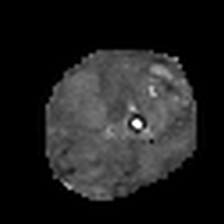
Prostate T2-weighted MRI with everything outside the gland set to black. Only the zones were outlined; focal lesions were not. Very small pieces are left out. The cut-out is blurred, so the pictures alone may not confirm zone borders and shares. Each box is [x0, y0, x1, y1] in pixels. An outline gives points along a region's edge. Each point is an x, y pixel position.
Picture 1. The peripheral zone is at outline 58,84 60,119 94,140 162,139 188,121 195,102 196,149 166,179 127,197 89,200 53,177 46,156 46,105.
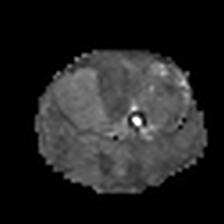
Picture 2. Position of the peripheral zone: outline 47,86 69,121 119,140 165,136 182,126 195,102 207,130 203,156 142,193 97,193 71,182 39,153 35,116.
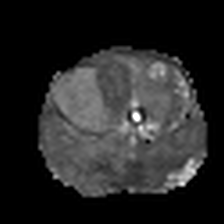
Picture 3. Position of the peripheral zone: box [39, 94, 207, 197].
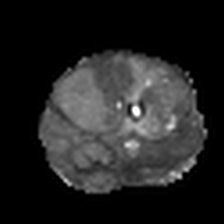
Picture 4. Position of the peripheral zone: outline 47,101 69,128 109,143 158,143 188,121 195,105 207,138 196,164 167,186 86,193 68,186 46,160 39,115.
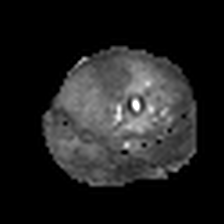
Picture 5. Position of the peripheral zone: outline 59,94 64,123 80,139 113,154 158,143 182,123 195,102 196,153 166,179 138,179 123,186 79,182 53,160 42,134 42,117.
- The central gland accounts for about 55% of the outlined gland volume.
- The peripheral zone accounts for about 45% of the outlined gland volume.